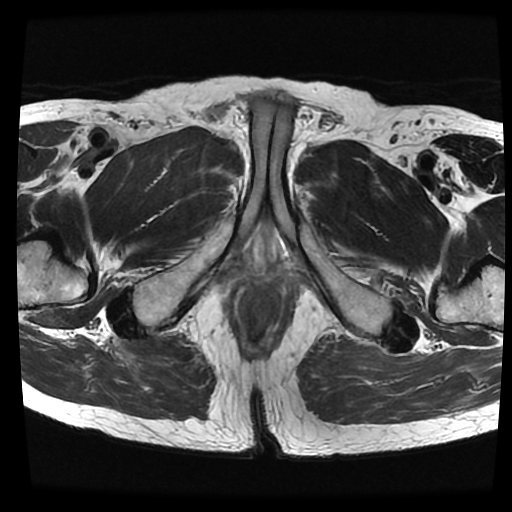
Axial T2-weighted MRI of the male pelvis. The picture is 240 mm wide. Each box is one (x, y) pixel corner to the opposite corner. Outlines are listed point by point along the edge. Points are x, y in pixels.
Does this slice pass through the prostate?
No. The slice is inferior to the prostate apex.